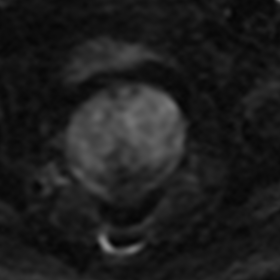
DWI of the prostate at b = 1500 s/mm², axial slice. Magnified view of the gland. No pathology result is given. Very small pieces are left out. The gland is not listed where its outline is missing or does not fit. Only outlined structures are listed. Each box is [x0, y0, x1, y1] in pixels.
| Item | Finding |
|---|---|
| Prostate | box [59, 76, 193, 207] |
| Lesion | none outlined |